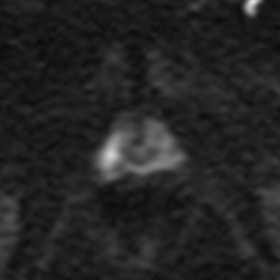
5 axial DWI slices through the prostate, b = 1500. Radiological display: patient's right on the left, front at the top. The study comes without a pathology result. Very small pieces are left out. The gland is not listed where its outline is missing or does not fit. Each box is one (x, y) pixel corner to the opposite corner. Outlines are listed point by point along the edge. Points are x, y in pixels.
Picture 1. Prostate gland: box (86, 105) to (191, 192). The lesion lies in the right side of the gland: (108, 156).
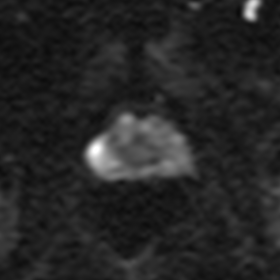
Picture 2. The prostate gland is at box (79, 112) to (196, 188). The lesion lies in the right side of the gland: (103, 155).
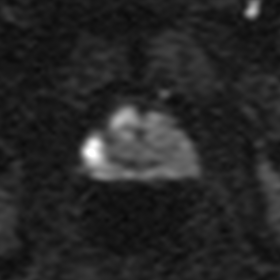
Picture 3. Position of the prostate gland: box (71, 101) to (200, 188). The lesion (right side of the gland): outline 118,105 130,105 138,109 143,114 143,128 141,131 106,131 108,172 87,172 79,164 79,147 86,136 105,130 106,116.
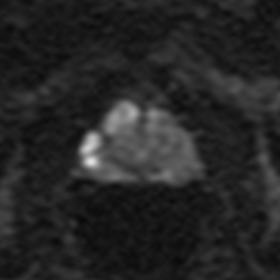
Picture 4. Prostate gland: box (68, 87) to (203, 192). The lesion (right side of the gland): outline 118,97 126,97 135,105 139,122 103,151 97,172 84,172 75,152 75,140.
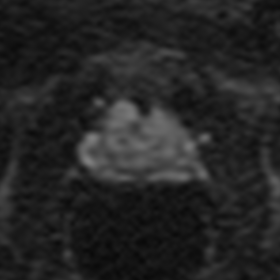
Picture 5. The prostate gland is at box (71, 97) to (207, 192).
- The lesion: right side of the gland, outlined on pictures 1 to 4, largest on picture 4; hyperintense to the adjacent tissue on picture 4.